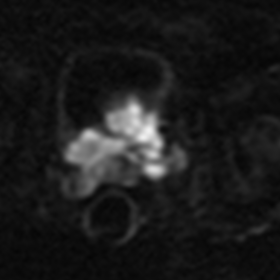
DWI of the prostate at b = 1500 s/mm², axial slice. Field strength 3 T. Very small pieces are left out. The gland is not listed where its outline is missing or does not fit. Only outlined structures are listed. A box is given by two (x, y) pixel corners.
Position of the prostate gland: box (57, 96)-(168, 180). The lesion lies in the gland on both sides of the midline: box (57, 96)-(168, 180). It takes up about 95% of the gland's cross-section.